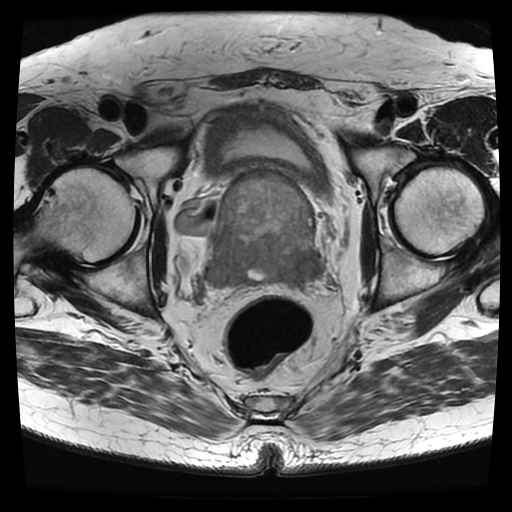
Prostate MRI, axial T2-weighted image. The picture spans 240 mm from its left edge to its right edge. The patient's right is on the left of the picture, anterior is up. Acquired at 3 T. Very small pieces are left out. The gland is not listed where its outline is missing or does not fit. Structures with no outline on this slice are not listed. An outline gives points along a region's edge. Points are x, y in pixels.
Findings: The prostate gland is at outline 248,171 275,171 303,193 323,264 322,276 309,291 280,284 207,286 219,211 231,186. The periprostatic adipose tissue appears in 2 pieces: outline 195,163 216,174 233,168 233,181 209,237 203,271 207,286 233,292 179,337 163,326 158,310 169,216 162,184 179,179; outline 328,169 346,178 359,177 366,193 359,246 360,293 346,336 338,334 341,300 317,253 313,211 299,185 299,179 310,180 330,203. It is outlined on both sides of the prostate. The lesion is in the prostate region, across the midline, at outline 225,228 246,239 274,233 293,241 315,263 316,275 304,287 282,280 214,284 216,243. Size on this slice: 50 x 27 mm. It occupies about 40% of the gland on this slice. Relative to the tissue around it, it is mildly hypointense. On this slice the prostate is 54 mm wide and 56 mm front to back.